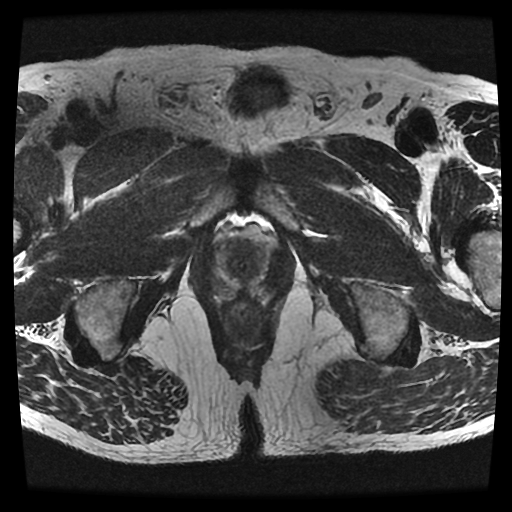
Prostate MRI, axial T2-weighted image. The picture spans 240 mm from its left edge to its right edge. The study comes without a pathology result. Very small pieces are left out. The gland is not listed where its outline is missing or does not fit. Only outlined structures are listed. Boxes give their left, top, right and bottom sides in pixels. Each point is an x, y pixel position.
Level: apex. The prostate gland is at box left=211, top=227, right=277, bottom=290. The central gland is at (243, 268). Periprostatic fat: (233, 218). It is outlined anterior to the prostate. Anterior midline fat thickness: 6 mm. The lesion (left anterior gland): (255, 246). It measures 13 x 8 mm. It is mildly hypointense to the adjacent prostate tissue.